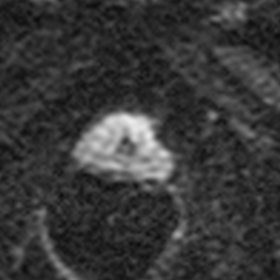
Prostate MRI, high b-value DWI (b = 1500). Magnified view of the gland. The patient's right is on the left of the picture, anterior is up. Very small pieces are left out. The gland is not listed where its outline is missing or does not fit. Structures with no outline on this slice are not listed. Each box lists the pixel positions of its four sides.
Findings: The prostate is at box left=63, top=102, right=195, bottom=202. The lesion (left side of the gland): box left=120, top=128, right=183, bottom=191. It takes up about 30% of the gland's cross-section.